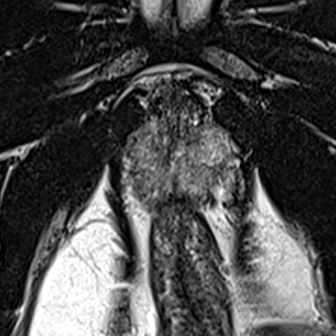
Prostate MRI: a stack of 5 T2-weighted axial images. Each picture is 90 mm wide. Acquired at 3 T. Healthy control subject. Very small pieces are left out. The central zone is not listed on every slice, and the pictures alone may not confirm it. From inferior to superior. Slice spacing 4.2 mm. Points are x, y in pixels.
Picture 1. Peripheral zone (PZ): (155, 176).
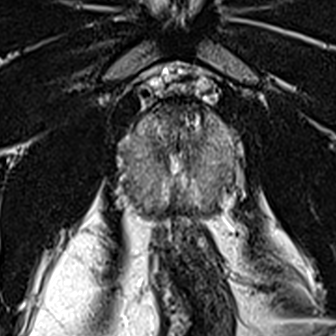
Picture 2. Position of the anterior fibromuscular stroma (AFMS): (168, 105).
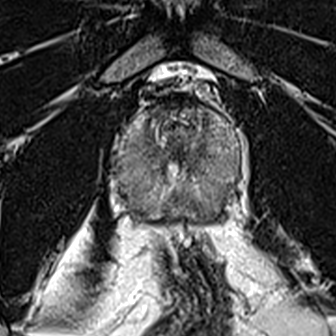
Picture 3. The anterior fibromuscular stroma (AFMS) is at (174, 100).
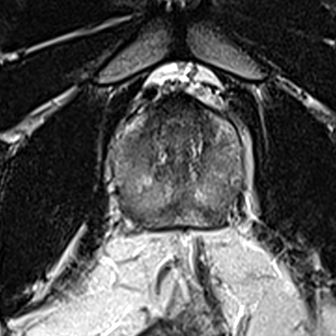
Picture 4. Anterior fibromuscular stroma (AFMS): (161, 109).
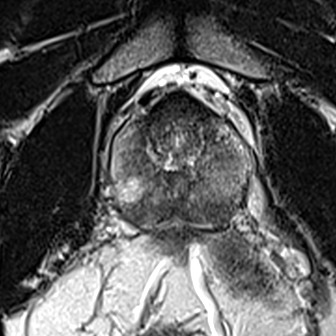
Picture 5. The anterior fibromuscular stroma (AFMS) is at (169, 108).
At its widest the gland measures about 36 mm transverse by 34 mm anteroposterior. About 25% of the outlined gland is transition zone. About 60% of the outlined gland is peripheral zone.